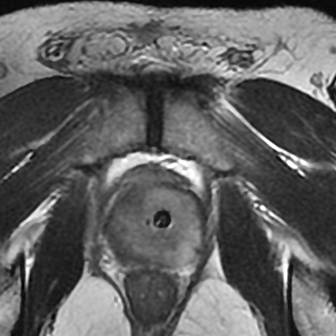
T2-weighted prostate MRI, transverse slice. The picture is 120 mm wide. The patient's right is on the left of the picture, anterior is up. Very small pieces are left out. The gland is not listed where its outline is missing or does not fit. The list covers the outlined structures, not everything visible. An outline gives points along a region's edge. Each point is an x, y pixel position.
- Level: mid-gland.
- Position of the prostate: outline 147,161 190,177 207,205 206,253 185,273 128,274 98,247 104,194 123,171.
- Central gland: outline 162,181 175,184 187,202 186,232 173,241 145,226 146,193.
- Position of the periprostatic adipose tissue: outline 134,140 161,145 176,154 197,153 210,169 213,183 211,198 187,173 154,160 137,162 122,170 107,185 101,186 103,170 111,151. It lies anterior to the gland.
- The lesion lies in the right peripheral zone: outline 130,185 143,189 144,230 163,245 160,258 149,263 122,260 106,241 105,220 111,201. It measures 28 x 19 mm. It takes up about 30% of the gland's cross-section. Relative to the tissue around it, it is mildly hypointense.
- The gland measures 39 mm transverse by 39 mm anteroposterior on this slice.